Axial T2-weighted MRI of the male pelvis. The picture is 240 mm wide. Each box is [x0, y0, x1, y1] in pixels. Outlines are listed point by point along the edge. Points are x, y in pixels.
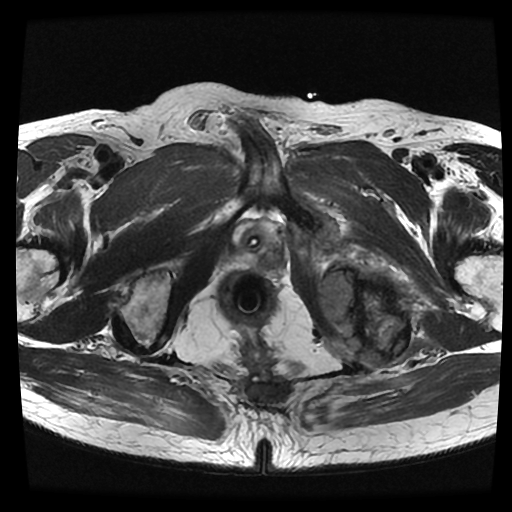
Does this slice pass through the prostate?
Yes.
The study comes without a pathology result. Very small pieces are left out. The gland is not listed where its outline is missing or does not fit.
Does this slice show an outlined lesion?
No.
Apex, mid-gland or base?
Apex.
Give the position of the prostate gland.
Outline 251,221 267,223 278,238 260,255 239,253 229,243 236,227.
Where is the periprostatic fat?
Outline 252,206 258,206 263,210 277,207 285,213 286,221 279,223 264,217 259,217 247,218 236,222.